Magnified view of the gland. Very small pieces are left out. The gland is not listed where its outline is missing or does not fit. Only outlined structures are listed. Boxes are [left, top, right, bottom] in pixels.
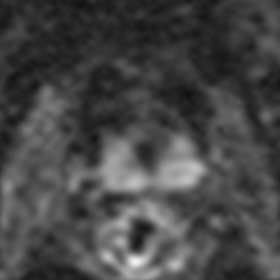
- Axial diffusion-weighted MRI of the prostate (b = 1500 s/mm²).
- The prostate is at box [88, 105, 215, 208].
- No lesion is outlined on this slice.